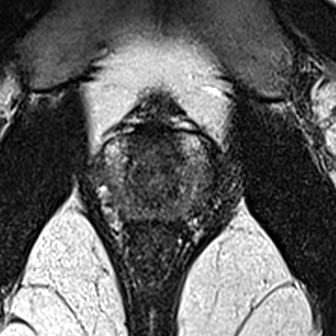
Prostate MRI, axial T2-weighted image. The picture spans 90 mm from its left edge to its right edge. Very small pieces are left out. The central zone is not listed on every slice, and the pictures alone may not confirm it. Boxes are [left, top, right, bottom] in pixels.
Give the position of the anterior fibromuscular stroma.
Box [132, 131, 173, 144].
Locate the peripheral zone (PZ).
Box [106, 136, 145, 218]; box [169, 135, 210, 219].
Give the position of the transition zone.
Box [126, 148, 184, 202].